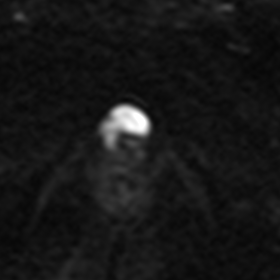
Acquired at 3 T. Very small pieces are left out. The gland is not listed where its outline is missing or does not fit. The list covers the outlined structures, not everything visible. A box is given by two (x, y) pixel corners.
Axial diffusion-weighted MRI of the prostate (b = 1500 s/mm²). The prostate is at box (89, 83)-(168, 168). The lesion is in the gland on both sides of the midline, at box (107, 95)-(156, 140). It takes up about 35% of the gland's cross-section. It is markedly hyperintense to the adjacent prostate tissue.